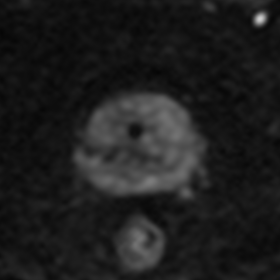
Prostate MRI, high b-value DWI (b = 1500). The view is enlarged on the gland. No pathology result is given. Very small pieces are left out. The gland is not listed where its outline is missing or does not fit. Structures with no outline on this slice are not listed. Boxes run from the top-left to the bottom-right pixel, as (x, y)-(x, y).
The prostate is at box (68, 84)-(208, 197). This slice has no outlined lesion.